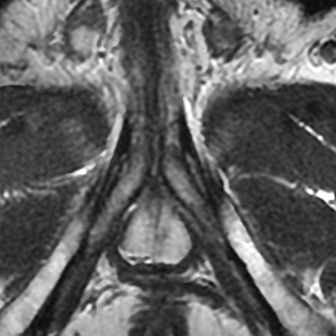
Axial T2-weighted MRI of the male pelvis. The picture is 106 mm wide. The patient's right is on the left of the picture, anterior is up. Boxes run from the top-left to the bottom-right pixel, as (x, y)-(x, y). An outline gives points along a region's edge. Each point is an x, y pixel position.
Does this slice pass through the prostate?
This slice does not pass through the prostate. The slice is inferior to the prostate apex.